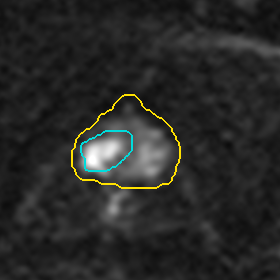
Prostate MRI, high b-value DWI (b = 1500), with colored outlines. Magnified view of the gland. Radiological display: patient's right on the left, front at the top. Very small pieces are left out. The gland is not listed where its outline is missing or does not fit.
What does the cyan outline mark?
A lesion in the right side of the gland.
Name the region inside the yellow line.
The prostate gland.
Relative to the tissue around it, the lesion is markedly hyperintense.